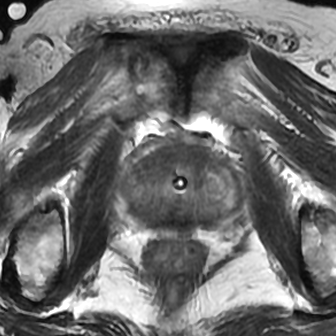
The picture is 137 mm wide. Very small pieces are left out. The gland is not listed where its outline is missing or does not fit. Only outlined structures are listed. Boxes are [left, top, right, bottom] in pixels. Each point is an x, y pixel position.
- T2-weighted prostate MRI, transverse slice.
- Prostate: box [115, 131, 251, 234].
- Periprostatic fat: (154, 121). It is outlined anterior to the prostate. In the midline the fat in front of the gland is 6 mm thick.
- The lesion is in the gland on both sides of the midline, in 2 parts on this slice, at box [131, 183, 221, 227]; box [150, 143, 213, 172]. It occupies about 35% of the gland on this slice. Relative to the tissue around it, it is hypointense.